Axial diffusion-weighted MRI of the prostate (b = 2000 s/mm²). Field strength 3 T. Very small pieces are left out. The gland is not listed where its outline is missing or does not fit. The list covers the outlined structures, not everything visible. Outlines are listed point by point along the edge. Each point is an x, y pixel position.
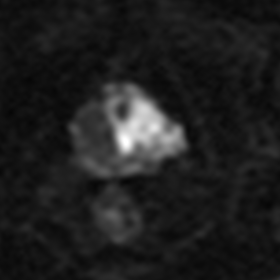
Findings: Position of the prostate gland: outline 116,73 144,77 178,96 197,130 192,158 159,176 83,178 65,150 61,111 84,85. The lesion is in the gland on both sides of the midline, at outline 125,87 156,95 172,115 168,142 140,159 121,159 104,134 104,115 118,108. It takes up about 30% of the gland's cross-section. Relative to the tissue around it, it is markedly hyperintense.